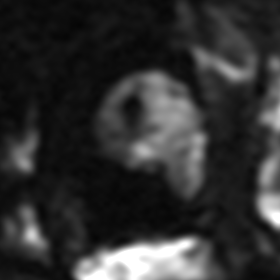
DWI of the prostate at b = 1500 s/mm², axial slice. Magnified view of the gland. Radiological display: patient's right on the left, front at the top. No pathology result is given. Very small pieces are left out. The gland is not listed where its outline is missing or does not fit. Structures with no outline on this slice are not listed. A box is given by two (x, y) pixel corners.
Position of the prostate gland: box (95, 66)-(209, 198). The lesion lies in the left side of the gland, crossing the midline: box (129, 79)-(197, 181). It takes up about 45% of the gland's cross-section. It is markedly hyperintense to the adjacent prostate tissue.